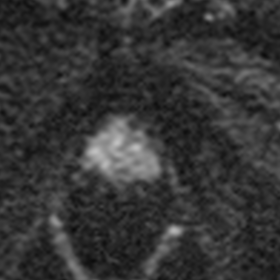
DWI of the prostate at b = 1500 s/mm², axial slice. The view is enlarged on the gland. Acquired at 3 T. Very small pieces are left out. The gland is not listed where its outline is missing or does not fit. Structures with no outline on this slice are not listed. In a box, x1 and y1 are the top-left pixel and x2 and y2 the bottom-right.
The prostate gland is at box x1=75 y1=105 x2=178 y2=199. The lesion lies in the left side of the gland: box x1=120 y1=139 x2=169 y2=188. It takes up about 30% of the gland's cross-section.